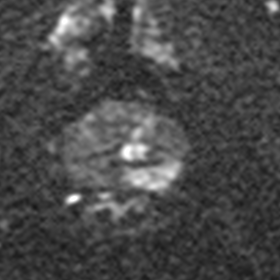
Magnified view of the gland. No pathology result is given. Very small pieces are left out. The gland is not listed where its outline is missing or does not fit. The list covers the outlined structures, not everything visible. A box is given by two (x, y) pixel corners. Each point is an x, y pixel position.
Prostate MRI, high b-value DWI (b = 1500). Position of the prostate: box (64, 99)-(193, 200). The lesion is in the left posterior gland, at (161, 172). It is markedly hyperintense to the adjacent prostate tissue.